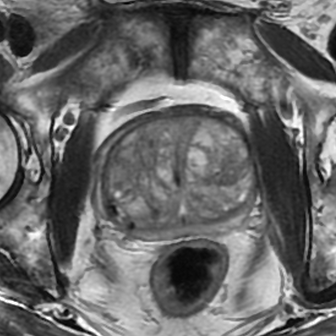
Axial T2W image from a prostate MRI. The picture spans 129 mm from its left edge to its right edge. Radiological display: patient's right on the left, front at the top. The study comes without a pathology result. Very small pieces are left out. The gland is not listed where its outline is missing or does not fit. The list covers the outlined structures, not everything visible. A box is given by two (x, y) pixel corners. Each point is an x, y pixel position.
The slice passes through the prostate at the mid-gland. Position of the prostate: box (91, 109)-(264, 244). The central gland is at (166, 173). The periprostatic adipose tissue is at (151, 90). It lies anterior to the gland, on both sides of the midline, more on the right. This slice has no outlined lesion. On this slice the prostate is 66 mm wide and 52 mm front to back. The central gland makes up about 80% of the gland's cross-section.